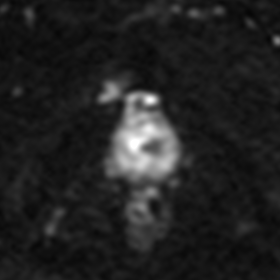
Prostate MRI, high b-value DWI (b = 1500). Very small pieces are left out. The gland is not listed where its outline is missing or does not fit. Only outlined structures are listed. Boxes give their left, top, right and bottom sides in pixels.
Prostate gland: box left=95, top=94, right=178, bottom=188. The lesion lies in the right side of the gland, crossing the midline: box left=112, top=114, right=145, bottom=161. It is hyperintense to the adjacent prostate tissue.